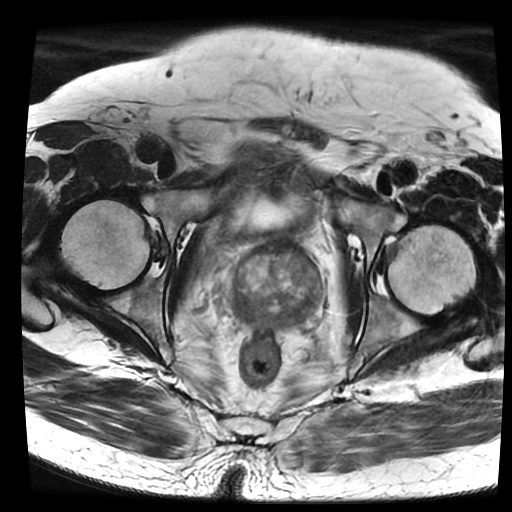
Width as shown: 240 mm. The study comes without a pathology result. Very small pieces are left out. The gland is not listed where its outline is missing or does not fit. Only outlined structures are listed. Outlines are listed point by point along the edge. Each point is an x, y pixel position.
Axial T2-weighted MRI of the prostate. The prostate gland is at outline (268, 239) (313, 252) (326, 284) (324, 304) (316, 315) (275, 333) (241, 327) (222, 297) (222, 280) (232, 260). Periprostatic adipose tissue, in 2 parts: outline (218, 217) (232, 256) (217, 285) (223, 317) (211, 344) (212, 385) (205, 385) (192, 374) (182, 348) (182, 329) (194, 256); outline (328, 202) (336, 208) (350, 281) (350, 346) (343, 364) (332, 361) (317, 338) (328, 311) (327, 283) (318, 260) (303, 243). It lies on both sides of the gland. The lesion is in the right posterior gland, at outline (239, 292) (255, 300) (258, 308) (256, 325) (243, 323) (235, 315) (234, 299). It measures 16 x 11 mm. It is hypointense to the adjacent prostate tissue.